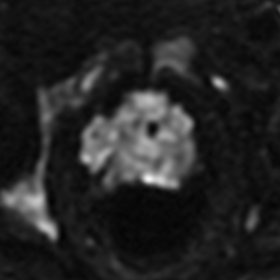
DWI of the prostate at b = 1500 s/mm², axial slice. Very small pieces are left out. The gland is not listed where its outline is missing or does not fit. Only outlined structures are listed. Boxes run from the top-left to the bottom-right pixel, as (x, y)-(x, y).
The prostate gland is at box (72, 81)-(206, 201). The lesion (gland on both sides of the midline): box (84, 93)-(194, 189). It takes up about 65% of the gland's cross-section.